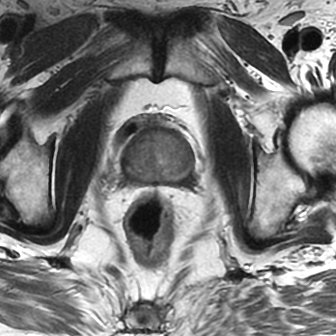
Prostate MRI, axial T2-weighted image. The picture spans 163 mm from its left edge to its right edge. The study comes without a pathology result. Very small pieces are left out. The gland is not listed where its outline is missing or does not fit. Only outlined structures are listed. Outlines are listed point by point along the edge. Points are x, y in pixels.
This slice is at the mid-gland. Prostate: outline (144, 127) (169, 129) (188, 141) (196, 169) (186, 183) (150, 186) (126, 176) (124, 152) (136, 132). Periprostatic adipose tissue: outline (173, 77) (181, 77) (193, 96) (214, 176) (213, 195) (206, 197) (199, 191) (192, 148) (187, 137) (172, 119) (153, 112) (136, 118) (117, 141) (121, 177) (117, 189) (108, 197) (97, 186) (96, 171) (113, 107) (132, 79) (145, 78) (155, 84). It is outlined anterior to and on both sides of the prostate. In the midline the fat in front of the gland is 14 mm thick. This slice has no outlined lesion. The gland measures 35 mm transverse by 28 mm anteroposterior on this slice.